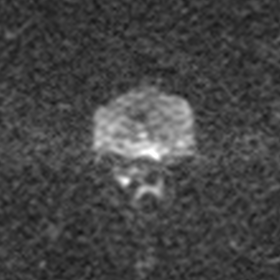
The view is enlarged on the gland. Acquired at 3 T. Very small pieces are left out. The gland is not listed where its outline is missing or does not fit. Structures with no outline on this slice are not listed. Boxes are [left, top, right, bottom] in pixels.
Findings: DWI of the prostate at b = 1500 s/mm², axial slice. Position of the prostate gland: box [86, 81, 203, 173]. No lesion is outlined on this slice.